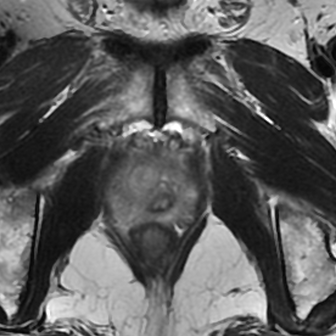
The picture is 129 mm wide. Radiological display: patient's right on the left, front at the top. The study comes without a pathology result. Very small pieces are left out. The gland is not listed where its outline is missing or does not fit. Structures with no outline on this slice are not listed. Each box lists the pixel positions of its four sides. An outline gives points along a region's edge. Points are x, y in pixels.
Findings: Axial T2W image from a prostate MRI. The slice passes through the prostate at the apex. The prostate gland is at box left=101, top=141, right=203, bottom=229. Position of the periprostatic adipose tissue: outline (174, 115) (189, 126) (190, 137) (161, 136) (157, 142) (116, 139) (117, 130) (127, 120) (148, 120) (158, 130). It is outlined anterior to the prostate. The lesion lies in the right anterior gland, crossing the midline: box left=125, top=150, right=167, bottom=197. Size on this slice: 22 x 12 mm. The gland measures 39 mm transverse by 34 mm anteroposterior on this slice.